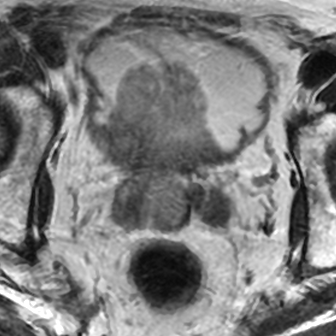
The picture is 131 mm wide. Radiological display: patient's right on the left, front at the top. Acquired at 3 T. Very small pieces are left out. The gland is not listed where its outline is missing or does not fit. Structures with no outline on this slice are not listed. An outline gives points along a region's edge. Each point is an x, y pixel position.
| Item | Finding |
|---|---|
| Study | T2-weighted prostate MRI, transverse slice |
| Lesion | prostate region, mostly right of the midline; outline 117,114 133,117 152,134 154,157 147,167 177,172 193,189 196,211 188,233 130,237 109,221 115,184 135,172 118,168 99,139 100,125; 54 x 33 mm |